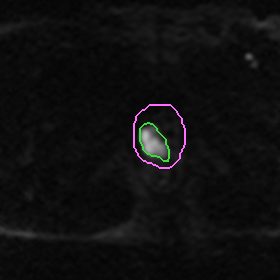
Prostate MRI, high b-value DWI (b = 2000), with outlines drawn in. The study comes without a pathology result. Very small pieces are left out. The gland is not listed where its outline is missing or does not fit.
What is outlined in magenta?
The prostate.
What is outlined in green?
A lesion in the right side of the gland, crossing the midline.